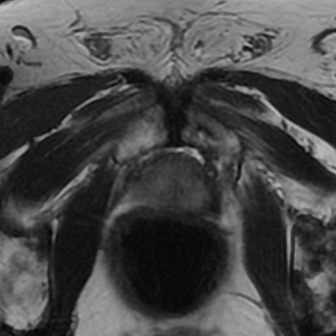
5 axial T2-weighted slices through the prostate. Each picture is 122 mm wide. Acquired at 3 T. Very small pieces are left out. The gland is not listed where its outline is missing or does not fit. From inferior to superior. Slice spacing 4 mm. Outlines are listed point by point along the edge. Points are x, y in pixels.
Picture 1, mid-gland. Position of the prostate: outline 161,149 205,156 221,184 221,221 122,206 127,176. The lesion is in the left side of the gland, at outline 182,169 197,169 211,185 212,204 202,215 185,215 173,203 173,179.
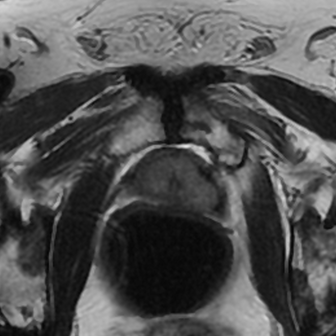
Picture 2, mid-gland. The prostate is at outline 171,149 189,150 228,184 228,221 198,220 127,197 127,178 138,162 151,150. The lesion lies in the left side of the gland: outline 190,168 220,187 222,204 216,213 191,213 177,203 177,180.
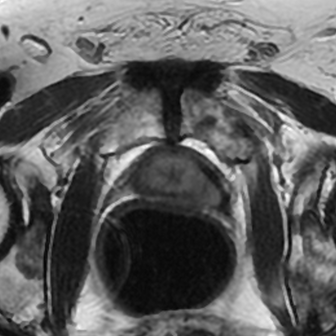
Picture 3, mid-gland. The prostate is at outline 157,143 184,144 216,164 236,190 235,219 132,198 119,175. The lesion lies in the left side of the gland: outline 195,169 207,171 219,183 225,193 223,206 219,208 202,206 190,198 186,191 186,179.
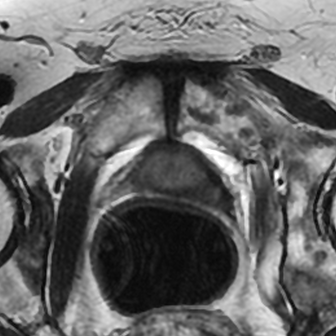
Picture 4, mid-gland. Position of the prostate: outline 156,141 174,141 198,150 224,178 235,219 213,213 195,199 156,193 113,195 123,173. The lesion lies in the left side of the gland: outline 194,160 201,160 220,181 228,196 230,215 212,209 194,194 179,192 198,172.
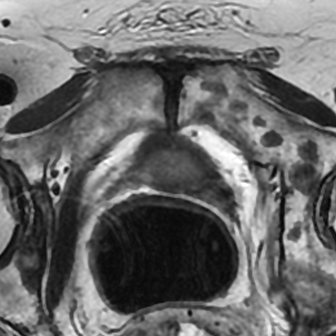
Picture 5. Position of the prostate: outline 162,133 190,137 212,154 235,191 235,222 200,199 167,190 116,191 142,141. The lesion is in the left side of the gland, at outline 178,141 186,141 200,147 212,160 228,185 228,195 234,206 234,213 226,212 222,206 203,195 183,193 172,185 174,177 193,176 197,171 193,162 181,151 174,148.
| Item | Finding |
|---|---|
| Gland | 41 x 27 mm (transverse x anteroposterior) at its widest |
| Lesion | left side of the gland; pictures 1 to 5, largest on picture 5 (33 x 17 mm), about 3.8 mL; hypointense to the adjacent tissue on picture 5 |
| Periprostatic fat | about 7.5 mL outlined, 0.5 times the gland's volume |